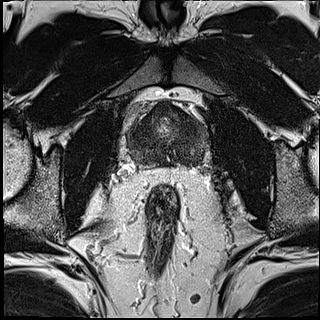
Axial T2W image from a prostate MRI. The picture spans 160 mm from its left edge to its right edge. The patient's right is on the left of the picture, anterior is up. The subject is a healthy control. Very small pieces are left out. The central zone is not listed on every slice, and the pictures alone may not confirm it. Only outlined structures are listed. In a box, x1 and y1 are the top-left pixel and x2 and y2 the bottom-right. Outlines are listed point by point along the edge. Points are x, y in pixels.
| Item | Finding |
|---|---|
| Peripheral zone | right outline 153,111 151,121 148,124 147,133 157,144 162,146 162,150 153,162 145,163 139,161 132,151 131,135 139,122; left box x1=173 y1=114 x2=205 y2=166 |
| Transition zone | box x1=149 y1=114 x2=182 y2=144 |
| Anterior fibromuscular stroma | box x1=154 y1=103 x2=184 y2=115 |
| Gland size | 37 x 31 mm (transverse x anteroposterior) |